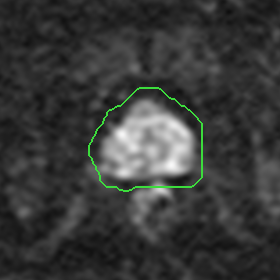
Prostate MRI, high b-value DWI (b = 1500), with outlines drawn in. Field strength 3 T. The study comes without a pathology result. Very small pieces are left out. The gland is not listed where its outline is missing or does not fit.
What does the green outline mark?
The prostate.